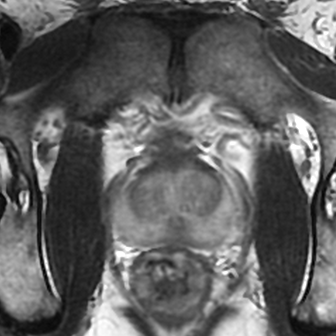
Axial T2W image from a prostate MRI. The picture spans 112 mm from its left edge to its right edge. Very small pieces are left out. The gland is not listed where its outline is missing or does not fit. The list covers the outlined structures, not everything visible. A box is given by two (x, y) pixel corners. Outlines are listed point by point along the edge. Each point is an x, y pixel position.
This slice is at the mid-gland. Position of the prostate: box (109, 147)-(248, 250). Central gland: box (127, 154)-(225, 223). The periprostatic adipose tissue is at outline (135, 92) (168, 101) (200, 92) (227, 99) (249, 120) (260, 143) (261, 198) (251, 199) (198, 154) (179, 146) (148, 151) (112, 195) (103, 194) (99, 186) (102, 133) (122, 102). It lies anterior to and on both sides of the gland. Anterior midline fat thickness: 16 mm. Fat-to-gland area ratio on this slice: about 0.9. This slice has no outlined lesion. The gland measures 46 mm transverse by 34 mm anteroposterior on this slice. The central gland makes up about 45% of the gland's cross-section.